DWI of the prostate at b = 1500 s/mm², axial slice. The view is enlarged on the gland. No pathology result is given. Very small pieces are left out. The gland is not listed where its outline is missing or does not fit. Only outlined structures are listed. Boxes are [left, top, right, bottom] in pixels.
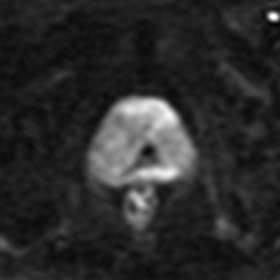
{"prostate gland": "box [81, 90, 202, 193]", "lesion": "gland on both sides of the midline, in 2 parts on this slice; box [112, 97, 174, 131]; box [125, 162, 183, 184]; about 25% of the gland's cross-section; hyperintense to the adjacent tissue"}